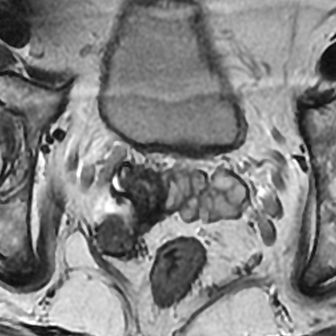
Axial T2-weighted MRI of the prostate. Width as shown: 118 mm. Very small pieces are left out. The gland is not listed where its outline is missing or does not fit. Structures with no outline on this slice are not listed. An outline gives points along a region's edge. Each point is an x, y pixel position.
{"lesion": "prostate region, right of the midline; outline 132,150 136,158 167,178 173,203 158,230 137,232 139,259 116,262 94,244 90,225 97,211 110,207 132,222 129,201 107,180 113,157 128,155; 39 x 25 mm"}